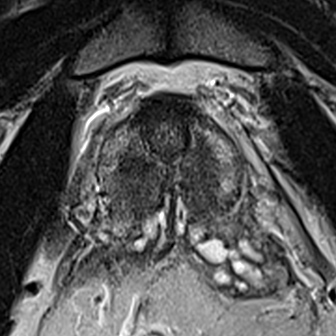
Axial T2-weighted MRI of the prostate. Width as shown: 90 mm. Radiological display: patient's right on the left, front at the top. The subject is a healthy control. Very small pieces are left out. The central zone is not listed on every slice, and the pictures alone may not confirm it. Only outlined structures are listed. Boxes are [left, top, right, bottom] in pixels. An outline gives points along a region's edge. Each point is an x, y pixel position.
Peripheral zone: right part outline 126,122 136,123 136,135 121,167 123,182 136,195 164,195 164,202 144,219 123,217 106,194 101,178 105,139 117,133; left part outline 212,123 218,126 239,153 243,161 244,184 239,195 227,206 214,212 202,212 189,201 187,192 210,193 222,171 222,161 215,143 202,130 202,124. The transition zone is at box [140, 115, 196, 163]. Central zone: box [123, 132, 222, 195]. On this slice the prostate is 39 mm wide and 28 mm front to back. The transition zone makes up about 20% of the gland's cross-section. The peripheral zone has higher T2 signal than the transition zone.